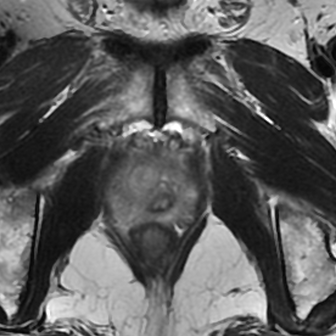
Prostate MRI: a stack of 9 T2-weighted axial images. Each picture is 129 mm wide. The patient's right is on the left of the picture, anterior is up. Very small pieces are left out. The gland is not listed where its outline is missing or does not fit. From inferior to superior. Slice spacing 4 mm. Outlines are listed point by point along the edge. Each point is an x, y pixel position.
Picture 1, apex. The lesion is in the right anterior gland, crossing the midline, at outline (152, 150) (160, 150) (166, 155) (164, 173) (149, 192) (137, 197) (127, 196) (125, 179) (129, 170) (144, 153).
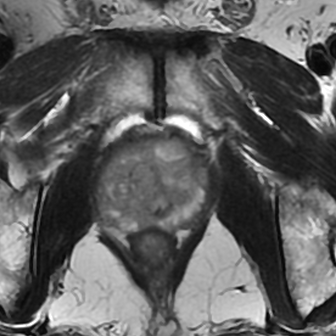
Picture 2, apex. The lesion (midline of the gland): outline (138, 160) (149, 161) (161, 177) (172, 207) (169, 220) (156, 219) (139, 202) (130, 181) (130, 170).
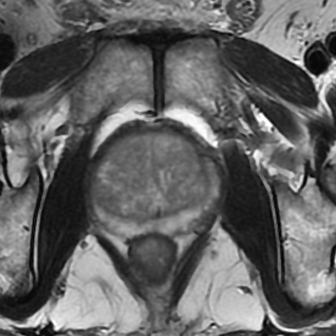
Picture 3, apex. The central gland is at outline (146, 127) (189, 139) (201, 156) (209, 188) (178, 219) (123, 226) (95, 197) (95, 170) (116, 140).
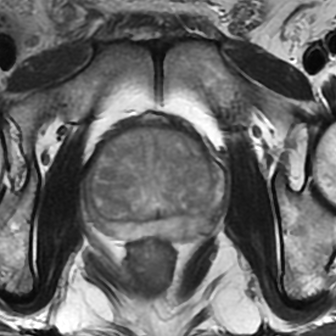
Picture 4, mid-gland. The central gland is at outline (139, 128) (181, 130) (209, 145) (218, 162) (219, 188) (206, 207) (121, 221) (94, 211) (88, 176) (96, 155) (120, 132).
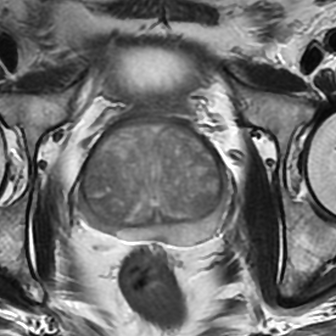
Picture 5, mid-gland. The central gland is at outline (155, 121) (191, 125) (218, 150) (225, 180) (217, 210) (173, 224) (117, 225) (97, 219) (84, 186) (96, 142) (113, 127).
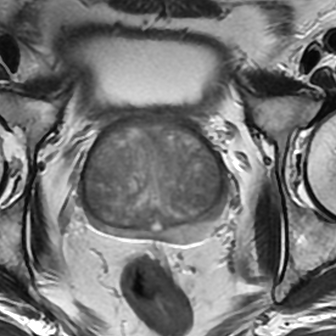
Picture 6, mid-gland. Central gland: outline (141, 122) (184, 129) (214, 153) (220, 196) (202, 219) (181, 226) (118, 226) (88, 201) (84, 179) (90, 148) (115, 125).
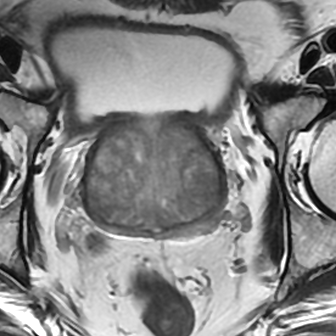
Picture 7, base. Position of the prostate gland: outline (163, 114) (191, 118) (218, 139) (229, 179) (225, 207) (199, 233) (116, 236) (87, 213) (81, 189) (84, 157) (116, 119).
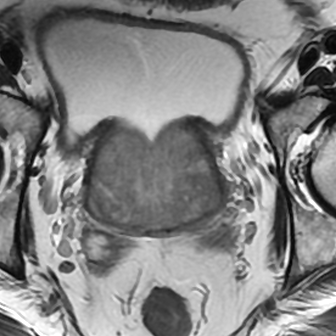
Picture 8, base. The central gland is at outline (118, 121) (150, 138) (170, 124) (196, 127) (229, 177) (223, 212) (181, 236) (127, 232) (101, 221) (87, 203) (89, 160) (98, 137).
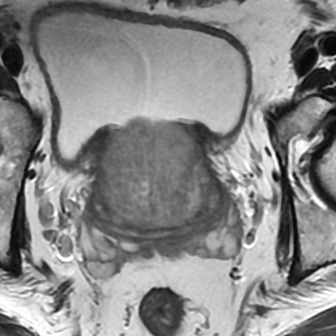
Picture 9, base. The central gland is at outline (142, 117) (177, 123) (202, 147) (223, 194) (218, 210) (206, 220) (182, 231) (141, 230) (102, 208) (95, 197) (99, 152) (122, 125).
Prostate: 62 mm transverse, 52 mm anteroposterior, 36 mm craniocaudal; outlined volume about 73 mL. The lesion is in the right side of the gland, crossing the midline, apex, on pictures 1 to 2, largest on picture 2 (26 x 12 mm), about 1.7 mL. The outlined periprostatic fat has a volume of about 16 mL, 0.2 times that of the gland.